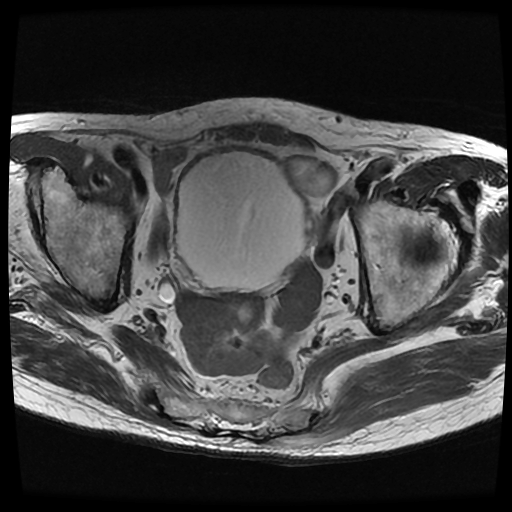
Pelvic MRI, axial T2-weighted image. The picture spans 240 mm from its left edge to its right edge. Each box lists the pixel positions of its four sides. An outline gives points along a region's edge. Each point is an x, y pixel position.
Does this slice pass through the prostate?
No. The slice is superior to the prostate base.